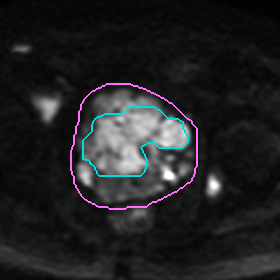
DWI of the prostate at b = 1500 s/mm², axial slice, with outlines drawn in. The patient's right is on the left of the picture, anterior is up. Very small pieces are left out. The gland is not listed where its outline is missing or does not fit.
{"magenta": "prostate", "cyan": "a lesion in the gland on both sides of the midline"}